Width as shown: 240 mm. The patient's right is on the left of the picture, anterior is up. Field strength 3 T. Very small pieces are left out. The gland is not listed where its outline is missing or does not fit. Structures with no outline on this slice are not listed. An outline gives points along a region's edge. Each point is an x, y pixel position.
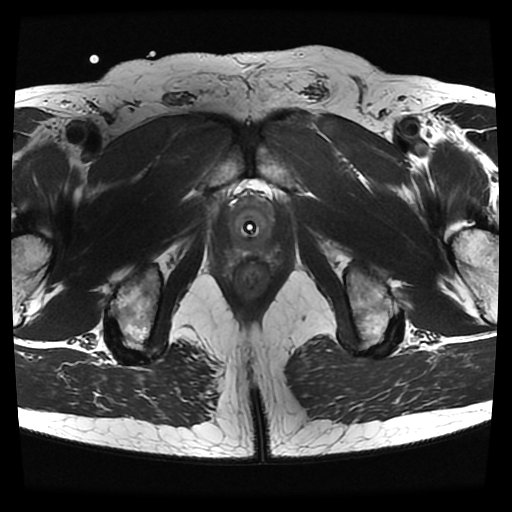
Axial T2-weighted MRI of the prostate. This slice is at the apex. Prostate gland: outline 242,191 266,193 277,207 278,227 265,258 239,255 230,246 226,208. Position of the central gland: outline 246,203 262,205 269,213 271,230 266,237 244,243 232,235 231,214. Periprostatic fat: outline 235,177 254,178 272,184 289,193 289,198 275,200 259,192 239,192 226,198 216,198 216,189. It is outlined anterior to the prostate. In the midline the fat in front of the gland is 7 mm thick. No lesion is outlined on this slice.